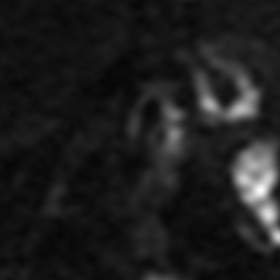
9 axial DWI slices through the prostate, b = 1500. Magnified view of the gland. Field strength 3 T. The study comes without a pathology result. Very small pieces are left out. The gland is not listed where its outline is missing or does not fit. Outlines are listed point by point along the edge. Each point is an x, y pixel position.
Picture 1. The prostate is at outline 152,79 175,93 188,127 188,145 169,172 146,162 129,132 129,110.
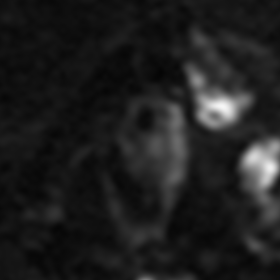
Picture 2. Prostate: outline 146,87 179,96 192,110 200,140 188,183 166,198 147,197 134,184 108,137 116,107. The lesion (left side of the gland, crossing the midline): outline 166,99 183,109 192,141 179,180 160,193 134,167 124,144 149,124.
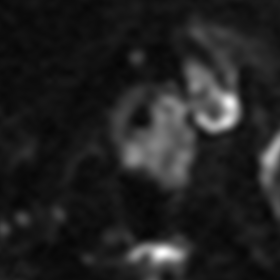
Picture 3. Position of the prostate: outline 131,83 173,83 188,106 197,138 178,194 156,189 140,173 117,167 112,157 103,122. The lesion lies in the left side of the gland, crossing the midline: outline 160,95 179,110 185,132 175,175 166,182 124,158 124,140 139,137 153,123.
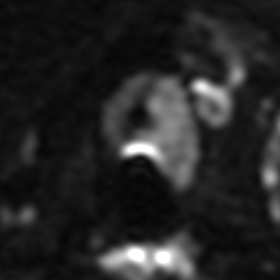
Picture 4. Position of the prostate: outline 160,70 188,84 201,115 197,172 186,189 159,184 143,164 117,163 99,135 99,120 121,85. The lesion lies in the left side of the gland, crossing the midline: outline 161,83 176,89 180,106 192,118 188,170 182,176 169,176 152,160 125,153 125,144 149,128 146,110.
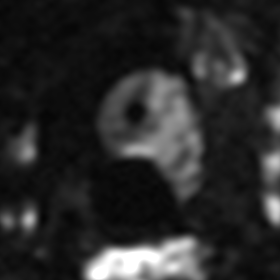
Picture 5. Position of the prostate: outline 134,70 183,75 201,111 209,162 196,192 181,206 157,173 105,155 95,140 100,97. The lesion is in the left side of the gland, crossing the midline, at outline 160,79 175,84 187,96 200,143 196,167 183,184 176,184 156,160 131,155 125,149 130,139 143,138 154,127 147,97 151,84.
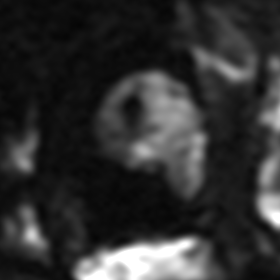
Picture 6. Prostate: outline 158,66 184,80 205,115 209,150 199,197 181,197 153,169 125,167 105,159 99,148 95,115 109,83. The lesion is in the left side of the gland, crossing the midline, at outline 152,79 171,80 192,110 197,159 191,180 177,180 156,160 128,149 146,108 141,89.
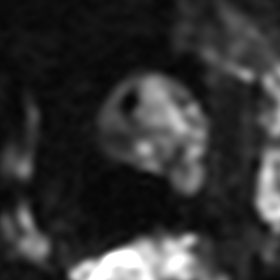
Picture 7. The prostate is at outline 134,70 174,71 209,101 214,138 199,193 177,193 165,181 123,168 95,145 108,89. The lesion (left side of the gland, crossing the midline): outline 148,78 175,83 202,115 202,144 187,180 132,152 142,134 153,131 133,111.
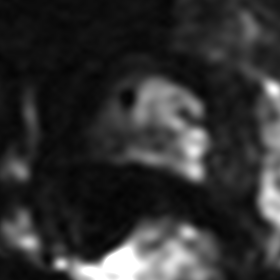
Picture 8. The lesion (prostate region, left of the midline): outline 143,79 161,79 197,105 191,115 201,128 201,170 195,176 181,176 162,136 134,116 133,90.
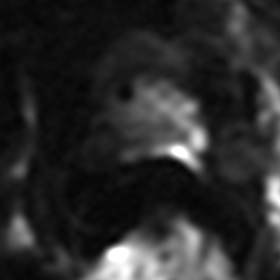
Picture 9. Position of the prostate: outline 156,75 170,75 205,119 208,150 200,167 178,168 155,150 158,120 142,111 137,96. The lesion (left side of the gland): outline 156,75 170,75 205,119 208,150 200,167 178,168 155,150 159,136 174,124 164,117 148,117 137,97 142,85.
The lesion is in the left side of the gland, crossing the midline, on pictures 2 to 9; markedly hyperintense to the adjacent tissue on picture 7.